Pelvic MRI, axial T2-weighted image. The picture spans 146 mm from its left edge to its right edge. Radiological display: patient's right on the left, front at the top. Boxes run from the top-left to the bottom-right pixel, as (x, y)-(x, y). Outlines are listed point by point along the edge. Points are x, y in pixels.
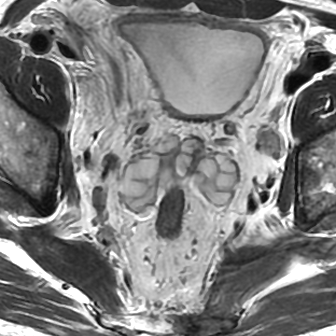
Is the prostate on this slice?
The prostate is not on this slice. The slice lies above the base of the gland.